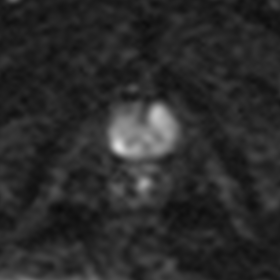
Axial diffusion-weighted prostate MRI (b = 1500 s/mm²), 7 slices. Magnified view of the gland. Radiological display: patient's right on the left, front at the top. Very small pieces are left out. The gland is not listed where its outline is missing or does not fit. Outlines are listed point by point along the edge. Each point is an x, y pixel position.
Picture 1. Prostate: outline 123,97 171,101 187,125 183,153 152,169 110,161 101,152 101,125 109,106. The lesion lies in the right side of the gland: outline 114,124 137,124 142,129 142,152 137,157 114,157 106,149 106,132.
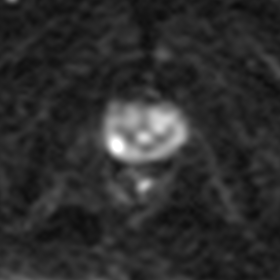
Picture 2. The prostate is at outline 107,94 174,95 190,111 190,152 144,168 109,167 98,148 98,100. The lesion (right side of the gland): outline 117,119 136,130 136,155 128,162 110,161 105,153 105,125.
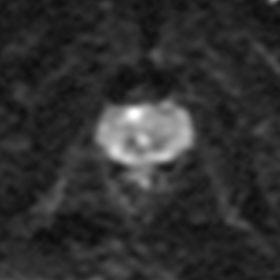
Picture 3. The prostate is at outline 130,87 186,103 198,122 197,145 189,157 159,168 118,168 95,157 87,144 88,113 106,95. The lesion lies in the right anterior gland, crossing the midline: outline 134,98 153,103 153,119 134,128 118,127 117,110.
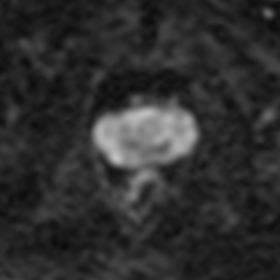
Picture 4. Prostate: outline 169,91 189,95 208,114 205,148 193,164 176,172 118,176 88,157 83,128 95,110. The lesion is in the gland on both sides of the midline, at outline 129,106 167,106 192,113 193,142 181,157 174,157 167,147 157,144 157,134 151,128 126,128 124,132 139,154 138,167 128,172 110,164 95,149 95,128 107,113.
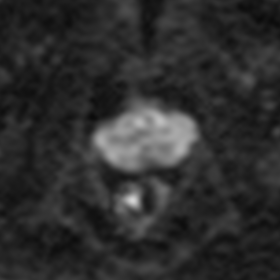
Picture 5. Prostate: outline 126,98 154,98 201,118 201,141 183,167 118,176 91,156 91,125.
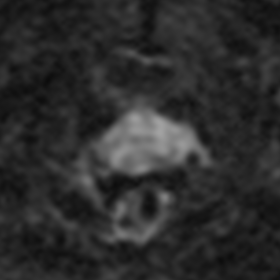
Picture 6. Position of the prostate: outline 133,102 156,102 197,121 219,147 223,170 114,179 88,164 83,139 91,125.
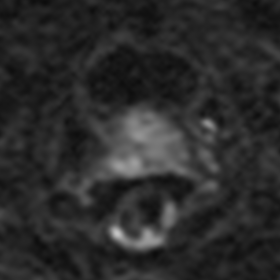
Picture 7. Prostate: outline 132,105 163,105 191,125 195,162 186,176 103,180 94,171 93,147 101,129.
The lesion is in the right side of the gland, crossing the midline, on pictures 1 to 4, largest on picture 4.